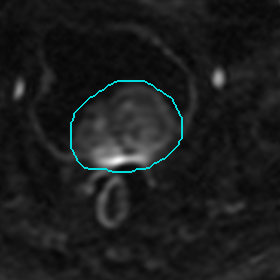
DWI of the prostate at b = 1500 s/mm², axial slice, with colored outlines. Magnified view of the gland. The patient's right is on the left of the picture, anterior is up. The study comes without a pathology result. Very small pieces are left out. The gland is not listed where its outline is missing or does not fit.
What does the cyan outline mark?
The prostate gland.